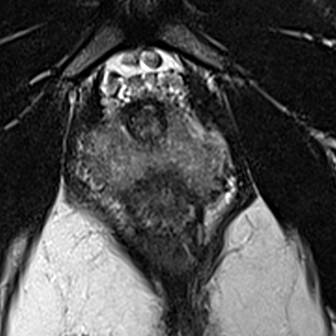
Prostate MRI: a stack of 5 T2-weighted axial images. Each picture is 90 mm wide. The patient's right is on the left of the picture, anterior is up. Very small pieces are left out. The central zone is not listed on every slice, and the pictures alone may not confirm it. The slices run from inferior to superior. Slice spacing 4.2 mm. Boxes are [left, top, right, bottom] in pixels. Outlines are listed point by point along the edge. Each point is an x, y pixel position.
Picture 1. The peripheral zone is at box [85, 110, 222, 185].
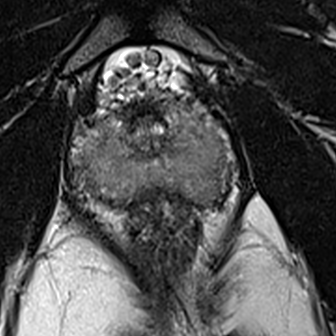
Picture 2. Peripheral zone: box [80, 103, 227, 204].
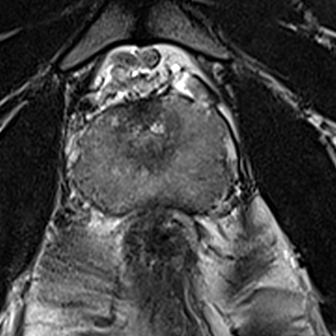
Picture 3. Position of the peripheral zone: outline 169,95 209,110 225,138 229,181 212,211 196,211 162,183 140,195 126,213 110,213 88,200 74,175 78,146 87,128 107,112 117,113 117,152 139,172 164,172 173,165 180,119 166,105.
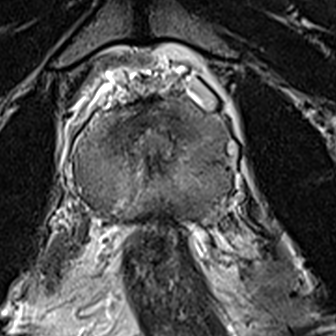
Picture 4. The peripheral zone lies on both sides: on the right at outline 109,110 123,110 131,117 113,129 104,148 115,159 149,175 147,186 115,219 93,209 80,192 74,173 80,138; on the left at outline 174,99 192,105 218,124 227,140 231,181 212,207 204,211 196,211 184,192 171,181 172,173 201,146 201,134 170,107.
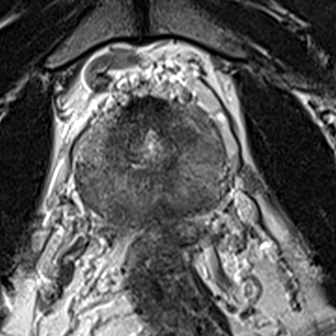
Picture 5. Peripheral zone: outline 173,105 198,110 227,148 229,179 218,199 204,211 138,224 107,217 86,202 74,182 74,167 87,133 115,110 121,114 108,136 108,152 128,174 173,174 192,165 192,129 171,111.
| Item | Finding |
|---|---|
| Gland | 41 x 34 mm (transverse x anteroposterior) at its widest |
| Transition zone | about 20% of the outlined gland |
| Peripheral zone | about 70% of the outlined gland |